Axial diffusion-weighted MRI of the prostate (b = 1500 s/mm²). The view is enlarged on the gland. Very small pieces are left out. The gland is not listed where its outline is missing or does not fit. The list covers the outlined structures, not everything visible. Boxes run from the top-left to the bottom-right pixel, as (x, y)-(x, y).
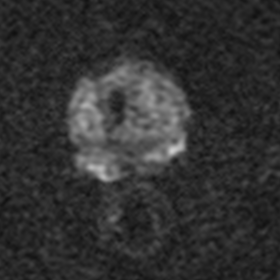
The prostate is at box (63, 64)-(193, 174). This slice has no outlined lesion.